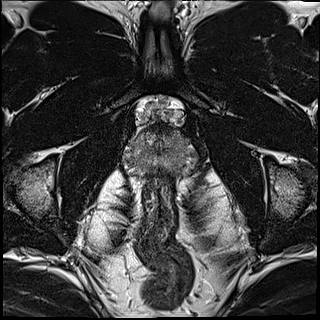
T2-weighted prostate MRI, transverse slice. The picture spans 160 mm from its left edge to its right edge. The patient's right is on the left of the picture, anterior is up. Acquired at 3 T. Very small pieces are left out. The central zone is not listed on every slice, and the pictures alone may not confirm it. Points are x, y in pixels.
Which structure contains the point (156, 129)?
The anterior fibromuscular stroma (AFMS).
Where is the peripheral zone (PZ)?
(143, 161).